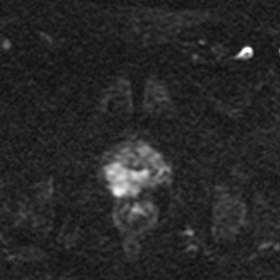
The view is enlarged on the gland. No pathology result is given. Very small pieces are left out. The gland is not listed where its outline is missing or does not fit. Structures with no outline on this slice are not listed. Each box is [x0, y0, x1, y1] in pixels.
Axial diffusion-weighted MRI of the prostate (b = 1500 s/mm²). The prostate is at box [92, 133, 179, 210]. The lesion (right posterior gland): box [100, 164, 141, 196]. Relative to the tissue around it, it is markedly hyperintense.